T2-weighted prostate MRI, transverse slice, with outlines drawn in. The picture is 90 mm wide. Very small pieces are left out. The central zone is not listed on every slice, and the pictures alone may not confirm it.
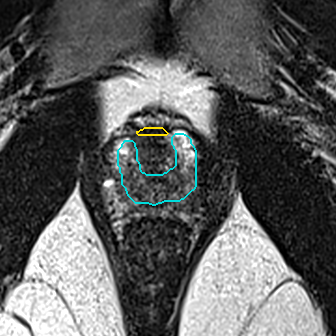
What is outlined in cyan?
The peripheral zone.
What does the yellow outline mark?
The anterior fibromuscular stroma (AFMS).